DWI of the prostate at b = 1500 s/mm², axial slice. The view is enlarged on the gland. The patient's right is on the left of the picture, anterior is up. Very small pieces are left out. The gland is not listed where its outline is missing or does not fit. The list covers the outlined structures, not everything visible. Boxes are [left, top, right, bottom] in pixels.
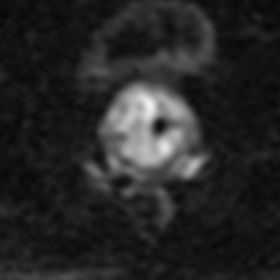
- Prostate gland: box [84, 69, 209, 180].
- The lesion (right side of the gland, crossing the midline): box [94, 80, 184, 173]. It occupies about 55% of the gland on this slice.